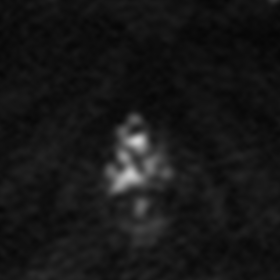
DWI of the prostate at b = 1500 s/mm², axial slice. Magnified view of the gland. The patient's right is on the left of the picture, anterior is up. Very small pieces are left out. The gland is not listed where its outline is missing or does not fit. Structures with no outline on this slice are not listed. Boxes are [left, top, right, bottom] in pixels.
Prostate: box [103, 110, 175, 196]. The lesion lies in the gland on both sides of the midline: box [110, 117, 164, 188]. It takes up about 60% of the gland's cross-section.